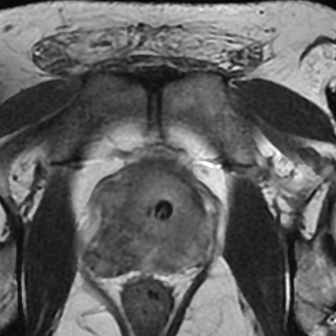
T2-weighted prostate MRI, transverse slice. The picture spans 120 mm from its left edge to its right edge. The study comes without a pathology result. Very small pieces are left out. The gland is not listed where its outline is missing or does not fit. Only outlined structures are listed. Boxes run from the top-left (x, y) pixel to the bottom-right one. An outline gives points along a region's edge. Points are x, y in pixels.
- The slice passes through the prostate at the mid-gland.
- Prostate: box (76, 156) to (221, 285).
- Position of the central gland: box (127, 162) to (205, 247).
- The periprostatic fat is at outline 119,110 136,110 152,126 168,118 183,118 206,131 234,176 235,205 230,215 225,215 218,187 200,165 169,153 146,153 102,172 88,193 80,218 74,220 66,197 73,161 90,132. It lies anterior to and on both sides of the gland. In the midline the fat in front of the gland is 10 mm thick. Its area is about 0.5 times that of the gland on this slice.
- The lesion (right posterior peripheral zone): box (82, 209) to (153, 277). It measures 27 x 21 mm. It is mildly hypointense to the adjacent prostate tissue.
- The gland measures 52 mm transverse by 46 mm anteroposterior on this slice.